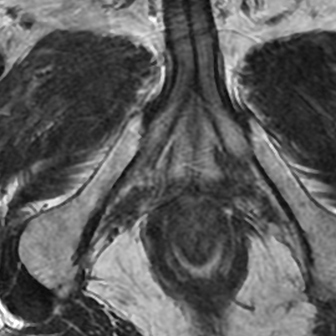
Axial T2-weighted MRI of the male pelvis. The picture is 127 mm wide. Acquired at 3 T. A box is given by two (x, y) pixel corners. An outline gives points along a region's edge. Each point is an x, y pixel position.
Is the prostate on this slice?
This slice does not pass through the prostate. The slice lies below the apex of the gland.